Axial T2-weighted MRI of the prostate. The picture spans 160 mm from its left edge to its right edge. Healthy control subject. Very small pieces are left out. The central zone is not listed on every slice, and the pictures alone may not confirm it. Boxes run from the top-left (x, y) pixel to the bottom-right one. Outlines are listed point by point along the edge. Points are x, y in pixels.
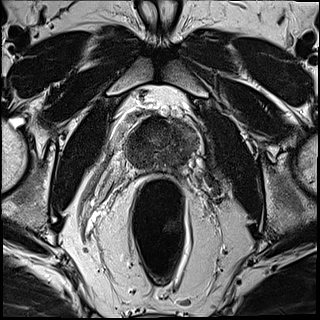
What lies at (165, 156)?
The central zone.
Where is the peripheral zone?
Outline 134,133 141,146 141,152 148,161 146,167 141,168 133,164 126,154; outline 171,122 181,122 194,129 199,137 198,148 184,163 178,160 178,154 184,140.
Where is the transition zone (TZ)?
Box (143, 130) to (173, 147).